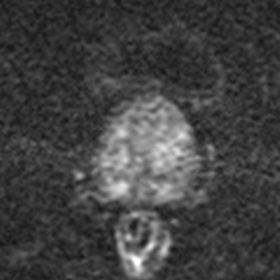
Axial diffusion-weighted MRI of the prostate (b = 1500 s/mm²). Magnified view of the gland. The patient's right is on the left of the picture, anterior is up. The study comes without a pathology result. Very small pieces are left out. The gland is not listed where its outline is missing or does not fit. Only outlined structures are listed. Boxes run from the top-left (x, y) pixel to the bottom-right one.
Prostate gland: box (81, 93) to (214, 214). No lesion is outlined on this slice.